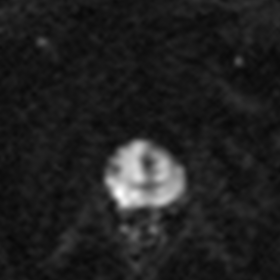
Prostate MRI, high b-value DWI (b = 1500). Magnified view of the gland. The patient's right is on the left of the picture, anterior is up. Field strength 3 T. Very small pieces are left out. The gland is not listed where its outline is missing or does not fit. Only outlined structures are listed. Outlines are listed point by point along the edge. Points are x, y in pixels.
Findings: Prostate gland: outline (141, 130) (159, 136) (185, 159) (195, 190) (188, 204) (175, 211) (121, 220) (108, 210) (99, 192) (98, 170) (108, 146) (120, 134). The lesion (right posterior gland): outline (112, 170) (123, 171) (148, 190) (151, 207) (147, 211) (118, 211) (114, 207) (105, 182) (105, 174). It is hyperintense to the adjacent prostate tissue.